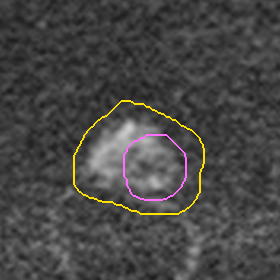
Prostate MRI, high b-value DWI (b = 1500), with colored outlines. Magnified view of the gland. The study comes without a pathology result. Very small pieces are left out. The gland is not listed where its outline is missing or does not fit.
{"yellow": "prostate", "magenta": "a lesion in the left side of the gland, crossing the midline"}